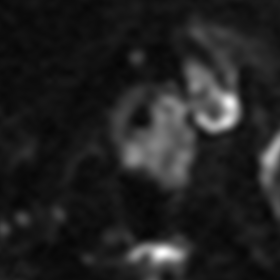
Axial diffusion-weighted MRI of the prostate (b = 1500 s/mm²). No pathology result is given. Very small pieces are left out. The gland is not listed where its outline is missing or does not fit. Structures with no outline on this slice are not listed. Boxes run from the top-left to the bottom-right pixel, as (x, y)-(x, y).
- The prostate gland is at box (103, 83)-(197, 193).
- The lesion is in the left side of the gland, crossing the midline, at box (125, 96)-(184, 181). It occupies about 40% of the gland on this slice. It is markedly hyperintense to the adjacent prostate tissue.